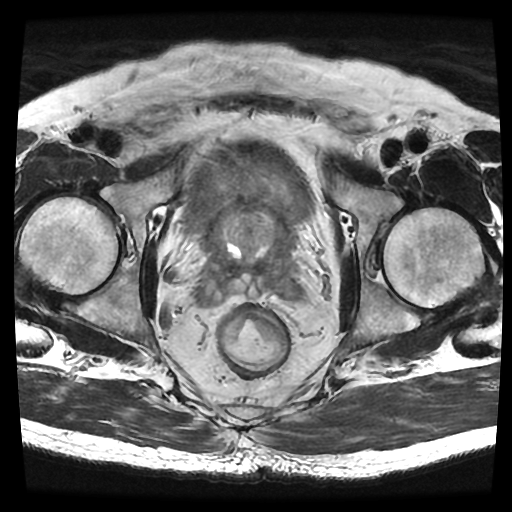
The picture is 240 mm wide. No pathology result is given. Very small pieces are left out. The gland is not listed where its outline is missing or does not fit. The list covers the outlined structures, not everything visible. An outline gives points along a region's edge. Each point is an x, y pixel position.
- Prostate MRI, axial T2-weighted image.
- The prostate is at outline 238,194 259,198 288,218 297,232 296,252 281,269 266,274 234,272 207,250 205,232 216,209.
- The lesion is in the left posterior gland, at outline 283,224 289,224 294,231 296,244 290,258 285,263 277,265 273,261 272,252 280,236. It measures 20 x 10 mm. Relative to the tissue around it, it is mildly hypointense.
- On this slice the prostate is 44 mm wide and 38 mm front to back.